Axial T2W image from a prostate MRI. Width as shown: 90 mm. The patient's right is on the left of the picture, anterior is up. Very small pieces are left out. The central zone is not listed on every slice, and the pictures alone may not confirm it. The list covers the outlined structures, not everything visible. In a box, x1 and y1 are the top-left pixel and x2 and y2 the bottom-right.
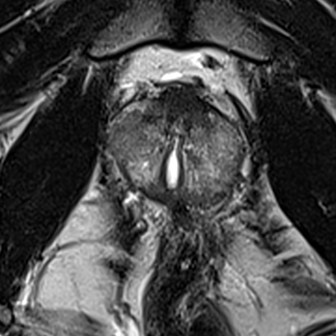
- Peripheral zone (PZ): right part box x1=114 y1=103 x2=166 y2=185; left part box x1=188 y1=113 x2=243 y2=191.
- Transition zone (TZ): box x1=162 y1=115 x2=207 y2=148.
- Anterior fibromuscular stroma: box x1=159 y1=98 x2=211 y2=113.
- On this slice the prostate is 35 mm wide and 29 mm front to back.
- The transition zone makes up about 15% of the gland's cross-section.